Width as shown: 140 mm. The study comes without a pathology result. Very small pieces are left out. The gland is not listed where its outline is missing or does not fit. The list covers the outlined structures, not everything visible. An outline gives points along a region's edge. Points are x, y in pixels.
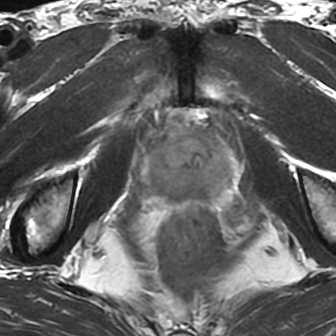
T2-weighted prostate MRI, transverse slice. Position of the prostate gland: outline (189, 108) (205, 108) (222, 120) (249, 162) (250, 185) (230, 205) (169, 205) (144, 196) (134, 185) (131, 142) (137, 128) (158, 113). The lesion lies in the right posterior gland: outline (154, 134) (167, 145) (175, 166) (190, 167) (204, 197) (181, 201) (143, 183) (142, 154). It measures 33 x 18 mm.